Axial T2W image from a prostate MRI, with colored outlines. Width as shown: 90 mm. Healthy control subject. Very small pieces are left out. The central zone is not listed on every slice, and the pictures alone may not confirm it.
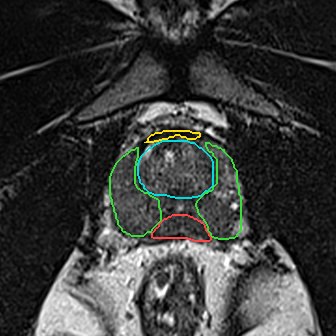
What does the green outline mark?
The peripheral zone (PZ).
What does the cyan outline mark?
The transition zone (TZ).
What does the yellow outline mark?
The anterior fibromuscular stroma (AFMS).
The gland measures 35 mm transverse by 30 mm anteroposterior on this slice.